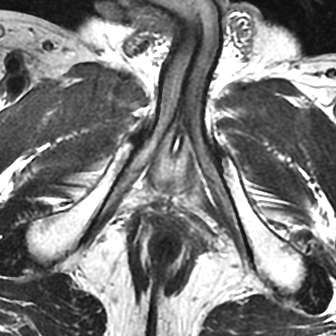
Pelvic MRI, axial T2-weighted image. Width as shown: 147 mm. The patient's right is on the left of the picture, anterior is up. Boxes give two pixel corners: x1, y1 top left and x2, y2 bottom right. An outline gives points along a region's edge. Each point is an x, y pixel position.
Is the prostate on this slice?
This slice does not pass through the prostate. The slice lies below the apex of the gland.